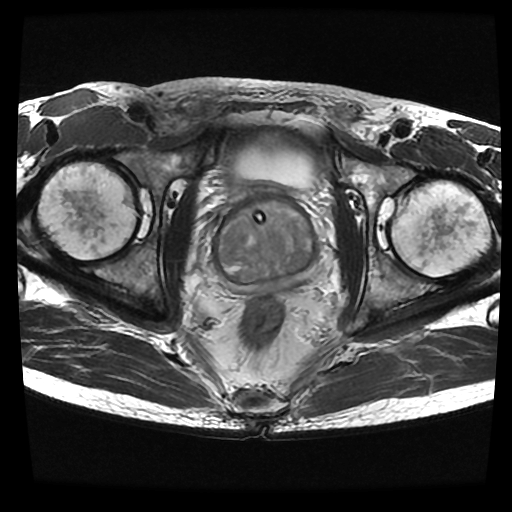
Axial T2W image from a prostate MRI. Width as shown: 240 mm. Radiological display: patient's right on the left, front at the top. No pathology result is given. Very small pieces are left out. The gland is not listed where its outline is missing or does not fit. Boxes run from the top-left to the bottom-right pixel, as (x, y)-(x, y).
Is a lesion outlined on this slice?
Yes, one.
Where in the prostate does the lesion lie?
In the right central gland.
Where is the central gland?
Box (214, 198)-(313, 285).
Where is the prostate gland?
Box (210, 192)-(324, 297).
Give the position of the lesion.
Box (223, 221)-(249, 268).